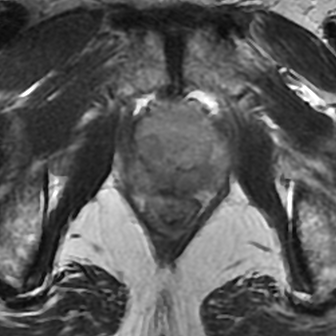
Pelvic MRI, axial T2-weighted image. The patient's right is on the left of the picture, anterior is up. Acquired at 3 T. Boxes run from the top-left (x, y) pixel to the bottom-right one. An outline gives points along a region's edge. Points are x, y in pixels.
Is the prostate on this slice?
Yes.
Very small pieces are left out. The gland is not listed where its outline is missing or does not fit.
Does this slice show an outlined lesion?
Yes, one.
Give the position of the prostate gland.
Box (122, 97) to (240, 206).
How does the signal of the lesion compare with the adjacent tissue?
Mildly hypointense.
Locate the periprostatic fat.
Outline 154,84 163,85 162,94 147,104 136,117 130,117 130,100 133,93; outline 193,85 211,86 224,97 224,118 216,116 213,107 203,97 185,94 185,90.
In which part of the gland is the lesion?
In the posterior gland on both sides of the midline.
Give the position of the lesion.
Box (127, 133) to (233, 202).